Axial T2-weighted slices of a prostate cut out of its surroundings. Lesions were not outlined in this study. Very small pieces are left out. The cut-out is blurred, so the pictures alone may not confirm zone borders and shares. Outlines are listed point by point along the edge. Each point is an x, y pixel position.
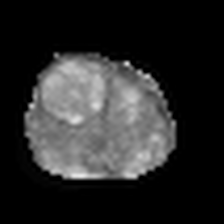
Picture 1. Position of the central gland: outline (56, 53) (98, 53) (129, 62) (159, 84) (176, 123) (176, 147) (162, 166) (136, 179) (65, 179) (37, 165) (25, 113) (38, 75).
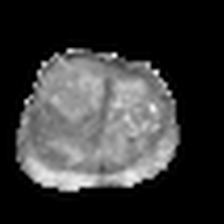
Picture 2. Peripheral zone: outline (27, 105) (33, 122) (34, 143) (51, 157) (90, 171) (127, 166) (137, 161) (159, 142) (167, 126) (168, 113) (174, 109) (180, 126) (180, 143) (167, 169) (153, 179) (145, 179) (132, 187) (86, 187) (74, 192) (59, 191) (35, 183) (16, 159) (16, 132).
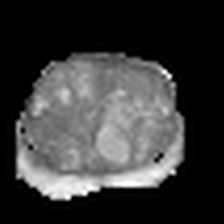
Picture 3. Position of the peripheral zone: outline (183, 118) (184, 161) (175, 174) (158, 187) (107, 187) (69, 200) (52, 200) (17, 178) (18, 122) (25, 143) (52, 166) (65, 171) (100, 175) (106, 171) (136, 171) (158, 161) (171, 143).
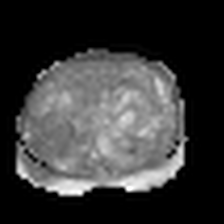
Picture 4. Peripheral zone: outline (181, 138) (187, 138) (184, 144) (184, 165) (176, 173) (175, 178) (162, 187) (145, 192) (131, 192) (119, 187) (98, 187) (80, 196) (62, 196) (34, 187) (16, 171) (16, 147) (19, 143) (36, 162) (63, 175) (90, 175) (95, 179) (105, 179) (110, 175) (129, 175) (135, 171) (148, 170) (158, 162) (165, 162) (175, 152).
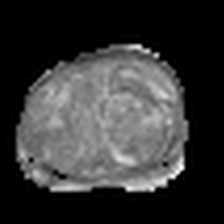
Picture 5. Peripheral zone: outline (18, 147) (32, 162) (44, 170) (53, 171) (62, 179) (131, 179) (144, 171) (157, 170) (173, 162) (182, 151) (184, 169) (171, 179) (166, 187) (149, 192) (131, 192) (119, 187) (98, 187) (86, 192) (55, 192) (39, 187) (25, 177) (16, 159).
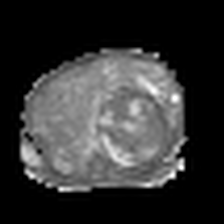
Picture 6. The peripheral zone is at outline (22, 130) (37, 147) (42, 160) (52, 170) (70, 179) (122, 179) (127, 175) (153, 170) (178, 137) (187, 138) (177, 155) (184, 160) (184, 169) (162, 187) (98, 187) (86, 192) (59, 191) (31, 179) (25, 173) (20, 157).
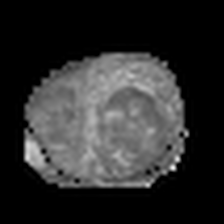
Picture 7. Position of the peripheral zone: outline (26, 130) (36, 137) (46, 160) (57, 167) (61, 174) (79, 184) (113, 184) (119, 179) (139, 179) (158, 169) (179, 137) (184, 138) (184, 152) (176, 168) (160, 176) (149, 187) (60, 187) (54, 183) (47, 183) (25, 161).
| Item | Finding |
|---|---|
| Central gland | about 85% of the outlined gland |